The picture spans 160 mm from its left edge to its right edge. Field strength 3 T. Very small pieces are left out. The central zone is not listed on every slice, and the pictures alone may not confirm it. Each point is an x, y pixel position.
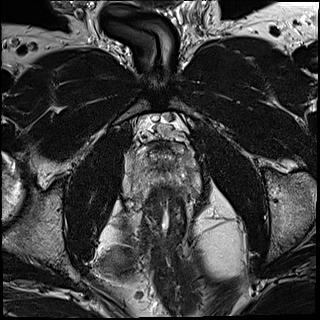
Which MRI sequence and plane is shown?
Axial T2W image from a prostate MRI.
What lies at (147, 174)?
The peripheral zone (PZ).
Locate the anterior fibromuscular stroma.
(166, 146).